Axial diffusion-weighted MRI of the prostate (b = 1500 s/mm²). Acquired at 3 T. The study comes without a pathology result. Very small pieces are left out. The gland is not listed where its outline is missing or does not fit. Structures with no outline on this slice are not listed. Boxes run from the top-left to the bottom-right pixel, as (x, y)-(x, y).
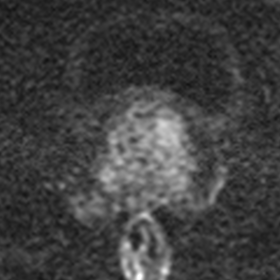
{"prostate gland": "box (95, 97)-(209, 212)", "lesion": "none outlined"}